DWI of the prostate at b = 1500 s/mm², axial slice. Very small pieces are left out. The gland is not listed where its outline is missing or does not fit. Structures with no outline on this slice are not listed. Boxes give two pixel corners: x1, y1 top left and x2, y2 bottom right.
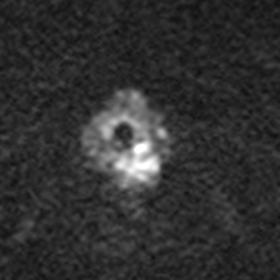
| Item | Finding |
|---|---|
| Prostate gland | box x1=75 y1=87 x2=178 y2=204 |
| Lesion | left posterior gland, crossing the midline; box x1=105 y1=134 x2=163 y2=192; about 30% of the gland's cross-section; markedly hyperintense to the adjacent tissue |